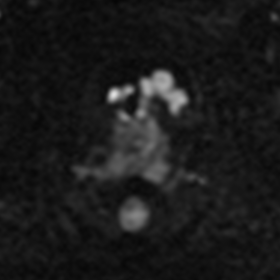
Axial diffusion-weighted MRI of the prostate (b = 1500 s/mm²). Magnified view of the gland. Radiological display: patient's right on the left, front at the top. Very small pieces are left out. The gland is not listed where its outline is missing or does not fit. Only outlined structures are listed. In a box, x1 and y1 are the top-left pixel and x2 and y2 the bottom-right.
Findings: Position of the prostate: box x1=93 y1=62 x2=189 y2=187. The lesion (left anterior gland, crossing the midline): box x1=105 y1=62 x2=189 y2=118. It occupies about 35% of the gland on this slice. It is markedly hyperintense to the adjacent prostate tissue.